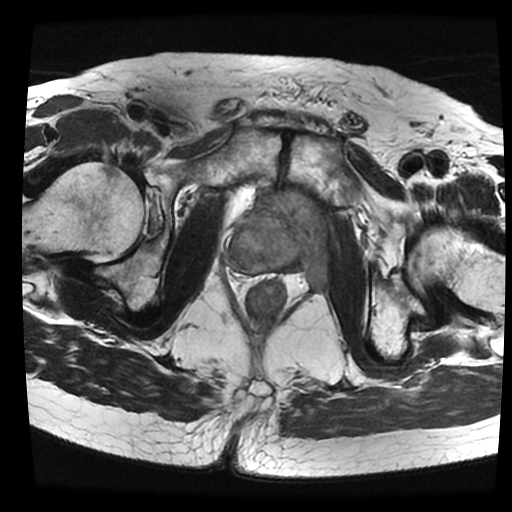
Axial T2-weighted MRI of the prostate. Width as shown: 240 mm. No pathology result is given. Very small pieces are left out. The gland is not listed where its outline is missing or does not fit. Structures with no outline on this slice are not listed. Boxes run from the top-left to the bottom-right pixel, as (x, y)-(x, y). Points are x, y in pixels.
- This slice is at the mid-gland.
- Prostate gland: box (223, 185)-(336, 287).
- Periprostatic adipose tissue: (238, 203). It is outlined to the right of the prostate. Its area is about 0.1 times that of the gland on this slice.
- The lesion is in the left side of the gland, at box (269, 189)-(332, 280). It measures 47 x 22 mm. It takes up about 40% of the gland's cross-section. It is mildly hypointense to the adjacent prostate tissue.
- On this slice the prostate is 53 mm wide and 48 mm front to back.